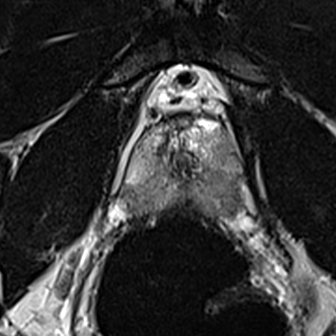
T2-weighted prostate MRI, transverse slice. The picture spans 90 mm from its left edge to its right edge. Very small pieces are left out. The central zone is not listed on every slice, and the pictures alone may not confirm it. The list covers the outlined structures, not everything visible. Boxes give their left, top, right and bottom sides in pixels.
Peripheral zone (PZ): right part box left=127, top=124, right=175, bottom=210; left part box left=196, top=123, right=242, bottom=216. The transition zone is at box left=160, top=134, right=211, bottom=184. Position of the anterior fibromuscular stroma: box left=172, top=115, right=196, bottom=130. The transition zone makes up about 20% of the gland's cross-section.